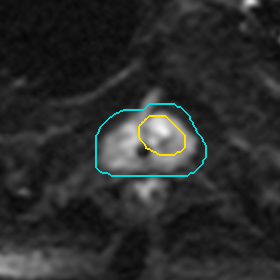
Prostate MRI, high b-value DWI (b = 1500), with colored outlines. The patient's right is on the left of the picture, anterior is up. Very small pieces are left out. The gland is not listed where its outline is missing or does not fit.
Outlines: The cyan line outlines the prostate. Outlined in yellow: a lesion in the left side of the gland, crossing the midline.
Relative to the tissue around it, the lesion is hyperintense.